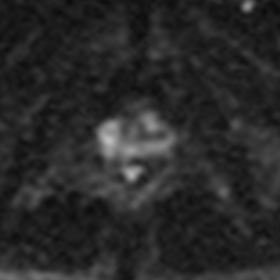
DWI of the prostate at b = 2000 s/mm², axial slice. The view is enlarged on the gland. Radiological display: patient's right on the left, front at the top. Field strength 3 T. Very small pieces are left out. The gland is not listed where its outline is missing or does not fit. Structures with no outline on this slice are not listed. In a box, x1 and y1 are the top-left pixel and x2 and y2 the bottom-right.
{"prostate gland": "box x1=87 y1=98 x2=176 y2=187", "lesion": "right side of the gland; box x1=97 y1=116 x2=126 y2=166; hyperintense to the adjacent tissue"}